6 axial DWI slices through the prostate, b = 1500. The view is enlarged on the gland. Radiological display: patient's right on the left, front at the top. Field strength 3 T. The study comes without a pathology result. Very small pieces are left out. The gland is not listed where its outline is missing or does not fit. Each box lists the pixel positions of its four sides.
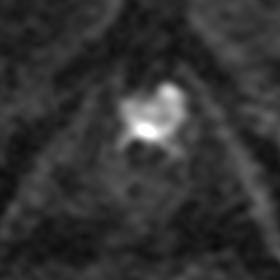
Picture 1. Position of the prostate: box left=110, top=75, right=194, bottom=155. Lesion 1 lies in the right posterior gland, crossing the midline: box left=129, top=113, right=162, bottom=141.
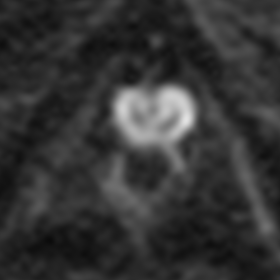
Picture 2. Position of the prostate: box left=96, top=80, right=208, bottom=159.
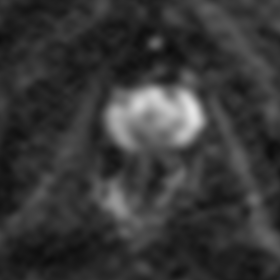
Picture 3. Prostate: box left=101, top=80, right=218, bottom=169.
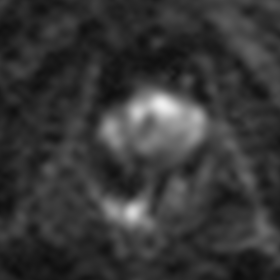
Picture 4. Position of the prostate: box left=87, top=66, right=218, bottom=178. Lesion 2 lies in the anterior gland on both sides of the midline: box left=115, top=85, right=185, bottom=127.
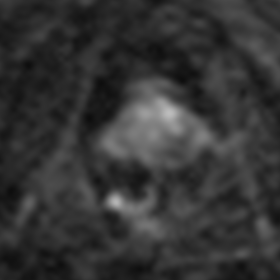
Picture 5. Prostate: box left=92, top=85, right=208, bottom=173.
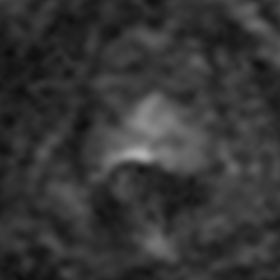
Picture 6. Position of the prostate: box left=82, top=85, right=222, bottom=183.
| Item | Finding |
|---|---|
| Gland | largest cross-section on picture 4 |
| Lesion 1 | right posterior gland, crossing the midline; picture 1; markedly hyperintense to the adjacent tissue |
| Lesion 2 | anterior gland on both sides of the midline; picture 4; markedly hyperintense to the adjacent tissue |